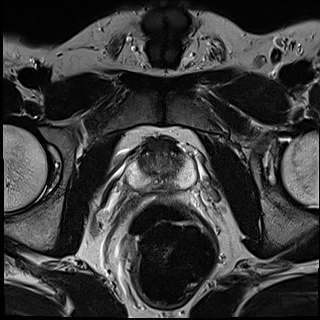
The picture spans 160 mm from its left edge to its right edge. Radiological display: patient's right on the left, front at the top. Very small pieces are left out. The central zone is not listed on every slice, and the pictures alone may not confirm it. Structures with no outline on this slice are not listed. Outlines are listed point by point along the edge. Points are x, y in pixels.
{"study": "Axial T2-weighted MRI of the prostate", "peripheral zone (PZ)": "right outline 135,158 140,169 150,178 145,187 135,190 128,184 128,166; left outline 188,155 195,165 197,181 191,188 185,189 180,186 177,177 186,165", "transition zone (TZ)": "outline 149,150 182,152 187,164 176,178 168,174 148,177 140,169 139,156", "central zone (CZ)": "outline 159,174 168,174 183,189 169,193 141,191", "anterior fibromuscular stroma": "outline 162,143 164,144 165,143 169,143 172,145 175,145 182,148 184,152 180,152 179,151 164,151 161,149 146,150 144,151 147,146 151,144 161,144", "transition zone share": "about 40% of the gland's area", "peripheral zone signal": "hyperintense to the transition zone"}